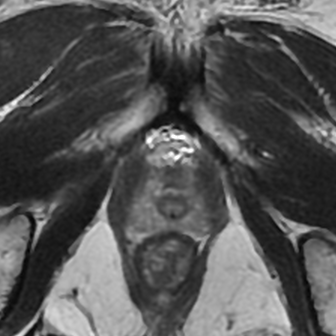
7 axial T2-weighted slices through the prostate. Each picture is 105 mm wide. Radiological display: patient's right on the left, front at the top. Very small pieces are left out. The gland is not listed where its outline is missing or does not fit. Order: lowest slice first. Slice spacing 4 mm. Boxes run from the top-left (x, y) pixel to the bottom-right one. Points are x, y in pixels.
Picture 1, apex. The periprostatic fat is at (169, 135).
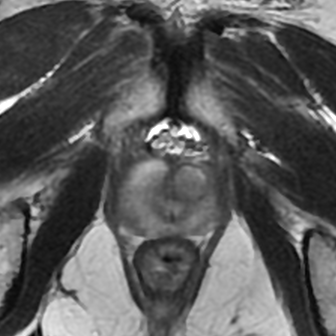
Picture 2, apex. The periprostatic fat is at (166, 136).
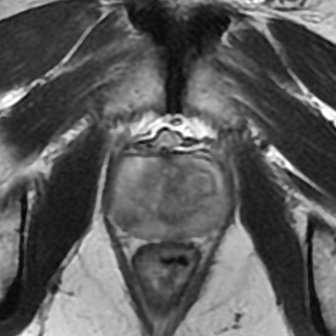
Picture 3, mid-gland. Periprostatic fat: (189, 125). The lesion is in the right posterior peripheral zone, at (129, 219).
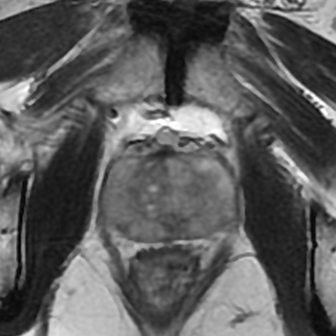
Picture 4, mid-gland. The periprostatic fat is at (193, 117). The lesion lies in the right posterior peripheral zone: (124, 226).
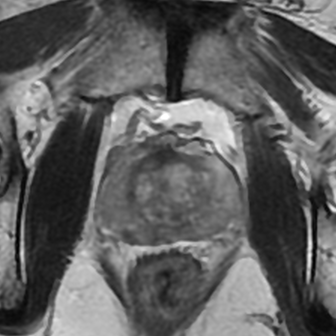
Picture 5, mid-gland. Position of the periprostatic fat: (214, 120). The lesion (right posterior peripheral zone): (130, 234).
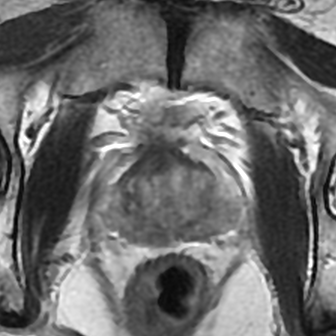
Picture 6, base. The periprostatic fat is at (136, 112).
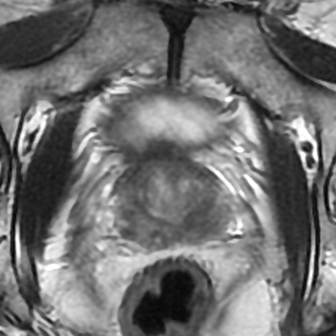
Picture 7, base. The prostate is at box (108, 149) to (248, 255).
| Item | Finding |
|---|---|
| Gland | 48 x 37 x 28 mm (transverse x anteroposterior x craniocaudal), about 30 mL |
| Lesion | right posterior peripheral zone, mid-gland; pictures 3 to 5, largest on picture 3 (10 x 7 mm), about 0.5 mL; mildly hypointense to the adjacent tissue on picture 3 |